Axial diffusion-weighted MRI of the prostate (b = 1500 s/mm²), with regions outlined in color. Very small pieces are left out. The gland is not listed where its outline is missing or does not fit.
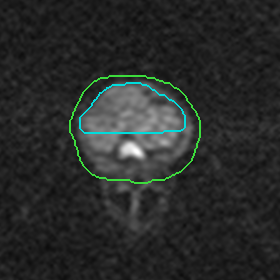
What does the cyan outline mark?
A lesion in the anterior gland on both sides of the midline.
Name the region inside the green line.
The prostate.
The lesion is hyperintense to the adjacent prostate tissue.